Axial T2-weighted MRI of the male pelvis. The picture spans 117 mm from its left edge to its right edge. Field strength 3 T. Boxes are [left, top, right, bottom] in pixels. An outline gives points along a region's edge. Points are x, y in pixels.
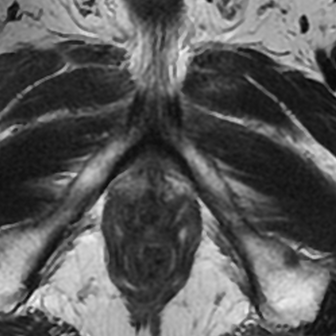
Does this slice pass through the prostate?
No. The slice lies below the apex of the gland.